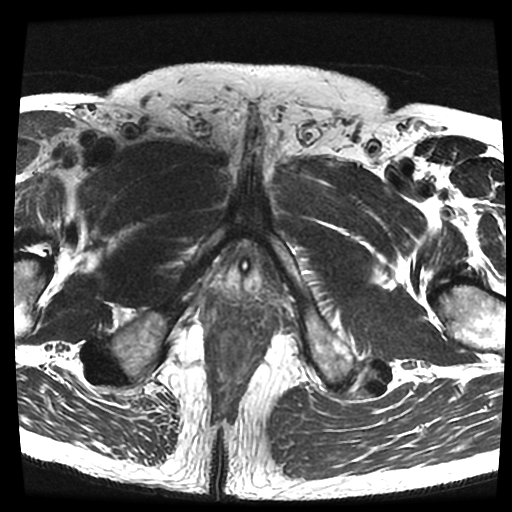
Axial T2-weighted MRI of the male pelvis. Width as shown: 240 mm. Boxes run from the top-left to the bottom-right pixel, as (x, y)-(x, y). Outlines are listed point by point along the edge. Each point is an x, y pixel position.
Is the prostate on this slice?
No. The slice is inferior to the prostate apex.